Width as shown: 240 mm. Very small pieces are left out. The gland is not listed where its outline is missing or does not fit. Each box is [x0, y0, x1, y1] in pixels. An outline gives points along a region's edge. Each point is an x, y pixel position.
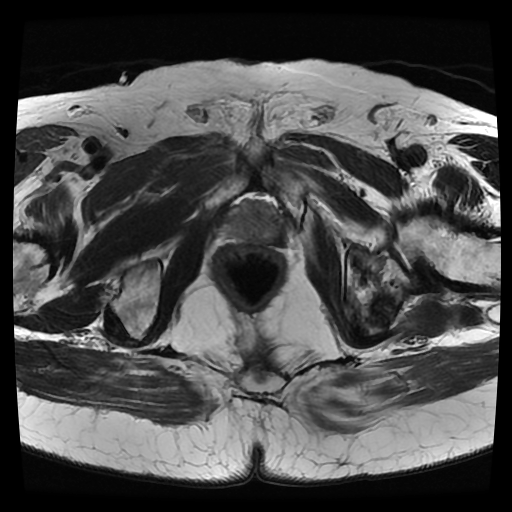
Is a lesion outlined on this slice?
Yes, one.
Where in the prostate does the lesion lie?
In the left posterior gland.
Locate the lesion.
Box [260, 223, 283, 245].
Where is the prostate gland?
Box [224, 199, 286, 249].
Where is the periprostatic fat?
Outline 252,191 268,193 275,197 277,203 263,199 249,199 233,207 233,202 237,197.
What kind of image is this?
Axial T2W image from a prostate MRI.